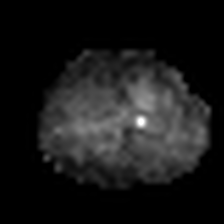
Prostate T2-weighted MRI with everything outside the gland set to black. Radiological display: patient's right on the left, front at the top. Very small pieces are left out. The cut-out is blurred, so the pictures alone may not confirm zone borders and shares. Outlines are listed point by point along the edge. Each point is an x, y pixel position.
Picture 1. The central gland is at outline 87,49 150,49 183,74 189,131 164,156 96,162 54,136 43,92.
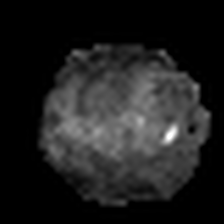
Picture 2. Central gland: outline 102,43 162,49 189,76 194,126 152,162 90,156 54,119 55,74 73,50.
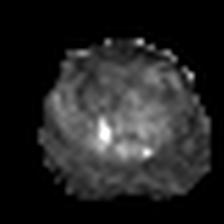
Picture 3. The central gland is at outline 108,38 170,50 194,74 194,126 164,156 102,162 62,139 43,114 66,51.
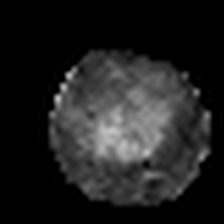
Picture 4. The central gland is at outline 93,49 170,61 200,91 200,120 169,162 91,162 54,131 54,97.
- The central gland accounts for about 65% of the outlined gland volume.